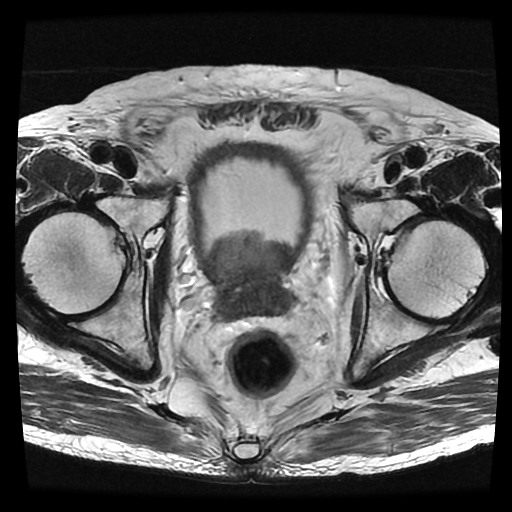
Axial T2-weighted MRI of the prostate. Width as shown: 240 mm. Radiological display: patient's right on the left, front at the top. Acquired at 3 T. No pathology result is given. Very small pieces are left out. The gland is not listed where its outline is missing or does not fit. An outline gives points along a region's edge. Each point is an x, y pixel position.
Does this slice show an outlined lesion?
Yes, one.
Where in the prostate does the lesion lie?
In the prostate region, across the midline.
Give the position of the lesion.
Outline 246,273 272,278 297,289 304,296 302,313 287,320 264,318 241,323 215,320 215,296 224,286.